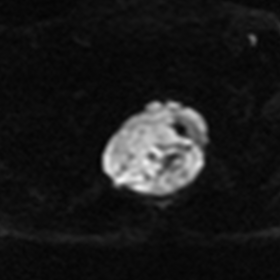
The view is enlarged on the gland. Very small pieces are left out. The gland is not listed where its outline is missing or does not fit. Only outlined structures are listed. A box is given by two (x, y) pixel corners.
- Prostate MRI, high b-value DWI (b = 2000).
- Prostate: box (93, 90)-(216, 209).
- The lesion (gland on both sides of the midline): box (100, 99)-(207, 197). It occupies about 65% of the gland on this slice.